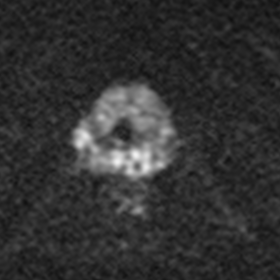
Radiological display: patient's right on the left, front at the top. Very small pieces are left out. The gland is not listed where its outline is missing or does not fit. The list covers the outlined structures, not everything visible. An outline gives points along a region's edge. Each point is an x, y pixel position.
Findings: Prostate MRI, high b-value DWI (b = 1500). Prostate gland: outline (125, 77) (140, 77) (152, 84) (183, 122) (183, 144) (177, 159) (169, 169) (157, 174) (110, 176) (84, 159) (73, 146) (73, 129) (92, 100) (106, 86). The lesion lies in the posterior gland on both sides of the midline, in 2 parts on this slice: outline (81, 129) (87, 129) (95, 135) (95, 146) (89, 149) (80, 148); outline (141, 139) (149, 139) (153, 144) (153, 159) (147, 166) (142, 169) (111, 169) (103, 164) (103, 152) (106, 149) (123, 149). It is hyperintense to the adjacent prostate tissue.